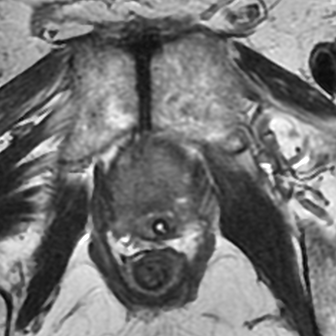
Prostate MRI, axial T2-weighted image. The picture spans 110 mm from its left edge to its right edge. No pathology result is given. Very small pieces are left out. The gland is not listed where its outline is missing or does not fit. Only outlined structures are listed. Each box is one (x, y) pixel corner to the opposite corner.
This slice is at the apex. Position of the prostate gland: box (99, 137) to (207, 242). This slice has no outlined lesion. On this slice the prostate is 35 mm wide and 34 mm front to back.